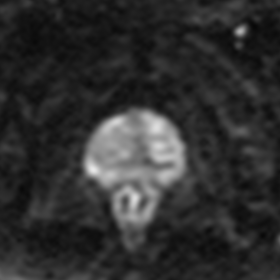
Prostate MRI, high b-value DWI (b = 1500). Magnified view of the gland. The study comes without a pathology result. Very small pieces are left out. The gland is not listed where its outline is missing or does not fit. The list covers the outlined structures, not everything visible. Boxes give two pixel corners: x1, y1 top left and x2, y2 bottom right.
Position of the prostate gland: box x1=79 y1=102 x2=193 y2=193. This slice has no outlined lesion.